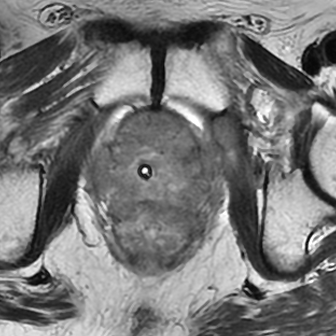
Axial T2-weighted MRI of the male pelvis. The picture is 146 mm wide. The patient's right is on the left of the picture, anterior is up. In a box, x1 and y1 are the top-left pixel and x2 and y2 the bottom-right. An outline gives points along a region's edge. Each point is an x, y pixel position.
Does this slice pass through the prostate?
Yes.
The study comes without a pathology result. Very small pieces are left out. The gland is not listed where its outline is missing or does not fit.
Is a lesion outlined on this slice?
Yes, one.
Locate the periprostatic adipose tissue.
Outline 132,98 149,98 151,103 131,110 120,117 108,129 101,131 101,124 109,113 117,105; outline 172,98 185,99 203,110 207,114 206,131 202,132 194,121 173,109 168,104 168,100.
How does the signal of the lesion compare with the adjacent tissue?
Mildly hypointense.
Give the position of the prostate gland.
Box x1=92 y1=104 x2=231 y2=222.
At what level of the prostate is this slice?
Mid-gland.
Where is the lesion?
Outline 153,108 185,119 201,136 217,141 224,148 227,165 210,193 201,192 173,174 146,146 140,149 128,167 113,161 108,144 123,121 138,111.
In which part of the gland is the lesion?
In the gland on both sides of the midline.